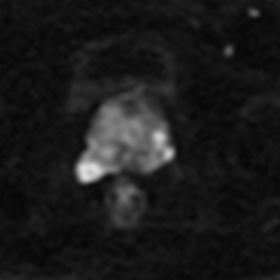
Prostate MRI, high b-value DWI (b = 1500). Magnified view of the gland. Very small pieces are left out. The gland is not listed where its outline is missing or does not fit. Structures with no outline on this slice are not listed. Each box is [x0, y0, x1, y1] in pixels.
Prostate gland: box [58, 83, 195, 198]. Lesion 1 lies in the right posterior gland: box [68, 147, 110, 189]. It is hyperintense to the adjacent prostate tissue. Lesion 2 is in the left side of the gland, at box [144, 119, 180, 171]. It is hyperintense to the adjacent prostate tissue.